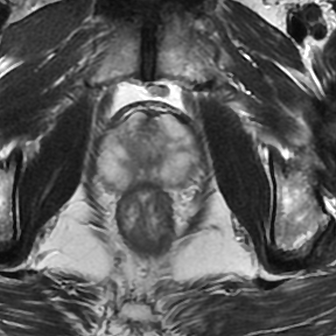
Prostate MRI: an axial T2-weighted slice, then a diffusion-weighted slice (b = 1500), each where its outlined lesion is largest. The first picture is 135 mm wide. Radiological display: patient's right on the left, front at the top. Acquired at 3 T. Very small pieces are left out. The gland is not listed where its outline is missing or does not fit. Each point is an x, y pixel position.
T2: lesion at (142, 155).
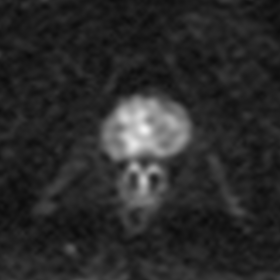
DWI: lesion at (137, 141).
The lesion outlined on T2 is in the right central gland, crossing the midline and measures 21 x 15 mm. The lesion outlined on DWI is in the right side of the gland, crossing the midline. Signal: hypointense on T2, hyperintense on DWI.